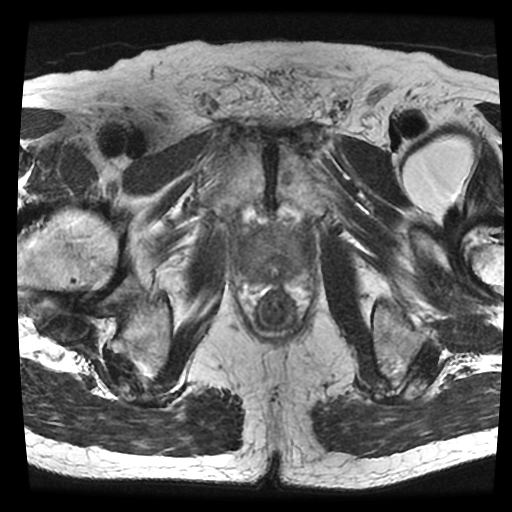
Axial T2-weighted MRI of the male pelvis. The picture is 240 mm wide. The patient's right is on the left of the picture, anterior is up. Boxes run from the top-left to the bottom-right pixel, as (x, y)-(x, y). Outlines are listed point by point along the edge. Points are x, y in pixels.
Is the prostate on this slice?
Yes.
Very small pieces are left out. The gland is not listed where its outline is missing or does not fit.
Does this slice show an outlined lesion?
Yes, one.
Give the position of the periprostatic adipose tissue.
Box (240, 201)-(305, 225).
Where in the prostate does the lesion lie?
In the right side of the gland.
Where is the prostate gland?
Box (229, 222)-(316, 285).
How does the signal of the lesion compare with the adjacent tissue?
Mildly hypointense.
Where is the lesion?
Outline (261, 227) (267, 228) (270, 231) (270, 239) (262, 249) (252, 255) (251, 269) (248, 275) (245, 277) (240, 276) (238, 255) (239, 243) (246, 235).